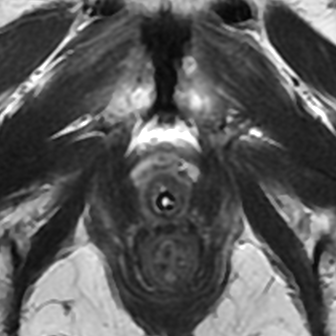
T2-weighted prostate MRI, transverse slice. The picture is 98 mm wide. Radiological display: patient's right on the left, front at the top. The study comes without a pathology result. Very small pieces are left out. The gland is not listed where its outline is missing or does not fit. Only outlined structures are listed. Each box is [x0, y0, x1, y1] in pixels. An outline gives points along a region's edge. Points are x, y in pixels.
Findings: This slice is at the apex. The prostate is at box [133, 155, 197, 222]. Position of the periprostatic adipose tissue: outline 151,117 168,126 176,123 196,126 199,130 199,153 158,146 123,157 130,133. It lies anterior to the gland. In the midline the fat in front of the gland is 7 mm thick. This slice has no outlined lesion.